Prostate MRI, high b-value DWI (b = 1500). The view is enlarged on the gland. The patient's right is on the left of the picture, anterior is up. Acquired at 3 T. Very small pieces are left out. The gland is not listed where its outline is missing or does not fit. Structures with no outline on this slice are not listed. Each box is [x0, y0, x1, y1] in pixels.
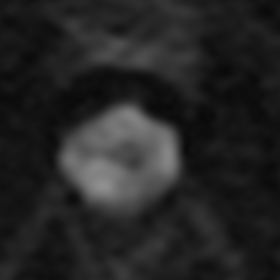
Prostate gland: box [54, 94, 183, 223]. The lesion is in the right posterior gland, crossing the midline, at box [76, 158, 140, 201]. It is hyperintense to the adjacent prostate tissue.